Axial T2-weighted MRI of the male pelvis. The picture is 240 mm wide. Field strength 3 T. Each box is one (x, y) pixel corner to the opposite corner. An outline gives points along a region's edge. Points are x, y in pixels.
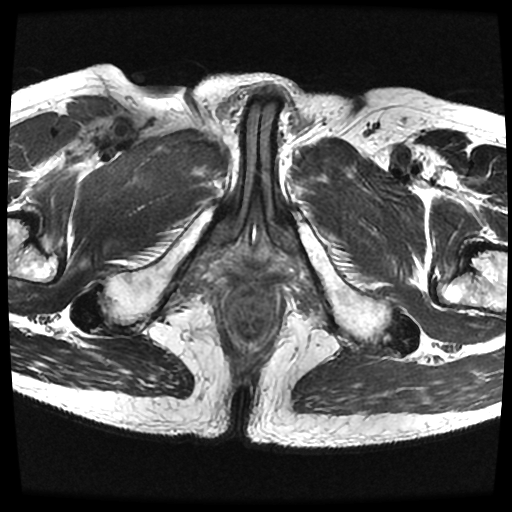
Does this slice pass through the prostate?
No. The slice lies below the apex of the gland.